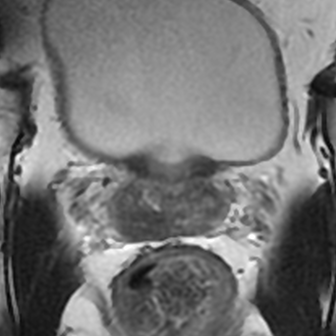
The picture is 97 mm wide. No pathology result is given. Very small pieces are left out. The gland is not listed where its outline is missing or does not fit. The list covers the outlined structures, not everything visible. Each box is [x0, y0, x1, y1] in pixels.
{"study": "Prostate MRI, axial T2-weighted image", "level": "base", "prostate gland": "box [88, 155, 247, 242]", "central gland": "box [111, 160, 229, 237]", "lesion": "none outlined", "central gland share": "about 65% of the gland's area"}